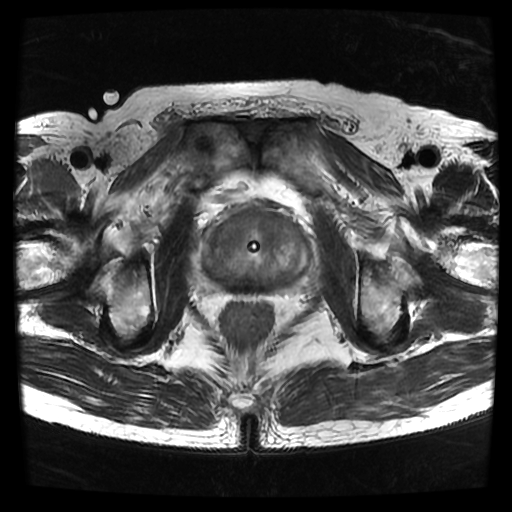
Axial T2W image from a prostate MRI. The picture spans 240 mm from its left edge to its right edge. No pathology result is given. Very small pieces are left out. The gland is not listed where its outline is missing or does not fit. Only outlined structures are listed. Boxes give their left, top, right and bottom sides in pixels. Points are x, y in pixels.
The prostate is at box left=200, top=201, right=318, bottom=298. Position of the periprostatic fat: (239, 184). It is outlined anterior to the prostate. Anterior midline fat thickness: 12 mm. The lesion lies in the right side of the gland, in 2 parts on this slice: (218, 271); (228, 238). It is mildly hypointense to the adjacent prostate tissue.